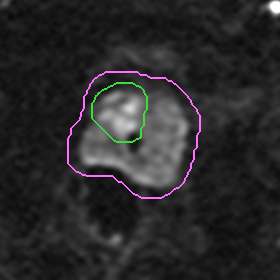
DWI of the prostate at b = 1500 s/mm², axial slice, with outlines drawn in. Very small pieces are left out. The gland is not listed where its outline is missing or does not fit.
Magenta: the prostate. Green: a lesion in the right anterior gland, crossing the midline.
The lesion is hyperintense to the adjacent prostate tissue.